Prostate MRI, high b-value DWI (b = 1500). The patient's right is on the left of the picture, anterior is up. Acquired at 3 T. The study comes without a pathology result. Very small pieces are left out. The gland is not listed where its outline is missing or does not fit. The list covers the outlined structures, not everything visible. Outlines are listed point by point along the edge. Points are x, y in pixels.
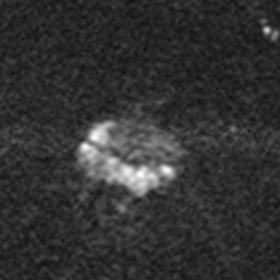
Prostate: outline 100,114 181,133 187,139 189,156 180,181 151,201 128,201 115,199 77,179 69,171 67,149 74,137. The lesion is in the gland on both sides of the midline, at outline 83,139 96,139 133,163 171,159 176,162 176,176 142,197 119,185 107,185 87,174 76,163 76,146. It takes up about 40% of the gland's cross-section. Relative to the tissue around it, it is markedly hyperintense.